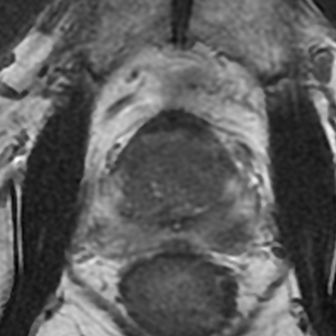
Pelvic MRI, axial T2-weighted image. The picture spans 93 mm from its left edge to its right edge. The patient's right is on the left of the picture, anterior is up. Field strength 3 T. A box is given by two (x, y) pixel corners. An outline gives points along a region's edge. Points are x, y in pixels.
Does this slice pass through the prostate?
Yes.
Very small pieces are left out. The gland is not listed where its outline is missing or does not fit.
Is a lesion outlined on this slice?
Yes, one.
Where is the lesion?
Outline (180, 137) (196, 140) (210, 159) (215, 189) (208, 203) (192, 201) (177, 183) (171, 160) (152, 154) (158, 142).
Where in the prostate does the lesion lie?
In the left anterior central gland, crossing the midline.
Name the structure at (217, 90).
The periprostatic fat.
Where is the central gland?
Outline (163, 121) (206, 139) (220, 161) (226, 202) (198, 225) (143, 219) (122, 198) (130, 155).
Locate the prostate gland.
Outline (169, 110) (204, 127) (241, 171) (261, 222) (249, 255) (162, 250) (111, 262) (98, 253) (92, 229) (115, 171) (134, 137).